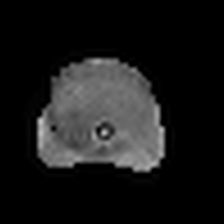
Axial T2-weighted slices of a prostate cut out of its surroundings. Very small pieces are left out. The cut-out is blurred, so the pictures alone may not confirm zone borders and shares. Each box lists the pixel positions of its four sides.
Picture 1. Position of the central gland: box left=51, top=58, right=151, bottom=154.
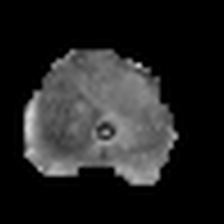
Picture 2. The central gland is at box left=38, top=49, right=160, bottom=158.
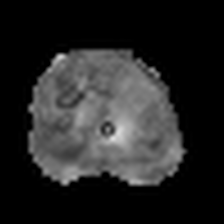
Picture 3. Position of the central gland: box left=29, top=49, right=178, bottom=167.
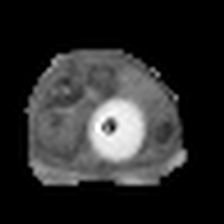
Picture 4. Central gland: box left=25, top=49, right=183, bottom=167.
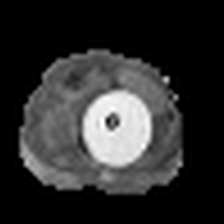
Picture 5. Position of the central gland: box left=24, top=49, right=183, bottom=172.
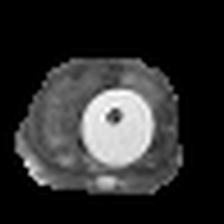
Picture 6. Central gland: box left=29, top=58, right=178, bottom=172.
- About 75% of the outlined gland is central gland.
- The peripheral zone accounts for about 25% of the outlined gland volume.